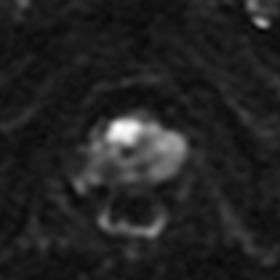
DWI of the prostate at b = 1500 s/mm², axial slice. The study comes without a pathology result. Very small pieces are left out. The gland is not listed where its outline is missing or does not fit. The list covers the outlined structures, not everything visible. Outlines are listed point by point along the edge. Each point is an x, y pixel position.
Prostate gland: outline 113,96 150,96 171,125 191,133 191,161 168,194 77,195 68,178 68,144 90,113. The lesion lies in the anterior gland on both sides of the midline: outline 123,108 139,108 148,116 147,139 135,154 113,154 96,144 101,116. Relative to the tissue around it, it is markedly hyperintense.